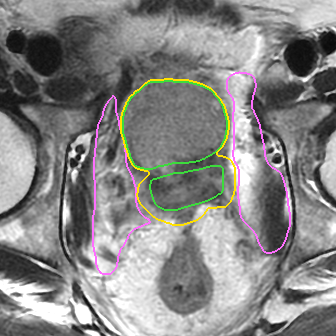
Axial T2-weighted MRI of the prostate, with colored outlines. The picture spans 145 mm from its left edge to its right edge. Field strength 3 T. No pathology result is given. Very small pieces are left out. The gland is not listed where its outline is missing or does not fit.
Outlines: The magenta line outlines the periprostatic adipose tissue. The yellow line outlines the prostate. The green line outlines a lesion in the gland on both sides of the midline, in 2 parts on this slice.